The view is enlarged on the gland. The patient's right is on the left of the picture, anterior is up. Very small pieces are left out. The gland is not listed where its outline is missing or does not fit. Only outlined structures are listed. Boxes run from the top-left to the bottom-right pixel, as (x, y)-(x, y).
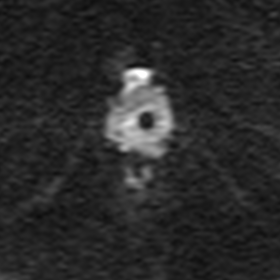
Prostate MRI, high b-value DWI (b = 1500). The prostate gland is at box (100, 59)-(183, 172). No lesion is outlined on this slice.